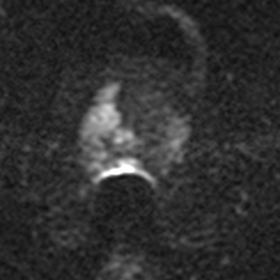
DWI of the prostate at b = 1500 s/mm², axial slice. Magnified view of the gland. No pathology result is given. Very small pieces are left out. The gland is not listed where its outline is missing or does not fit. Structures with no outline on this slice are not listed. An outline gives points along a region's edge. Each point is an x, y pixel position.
Findings: Position of the prostate: outline (130, 71) (160, 76) (186, 99) (193, 112) (195, 146) (176, 179) (159, 179) (143, 170) (103, 179) (91, 177) (73, 147) (73, 126) (87, 99) (102, 83). The lesion (right side of the gland): outline (116, 85) (120, 100) (128, 108) (126, 120) (135, 127) (135, 137) (131, 144) (115, 148) (115, 159) (110, 165) (95, 165) (80, 148) (80, 126) (96, 97). It takes up about 25% of the gland's cross-section. It is markedly hyperintense to the adjacent prostate tissue.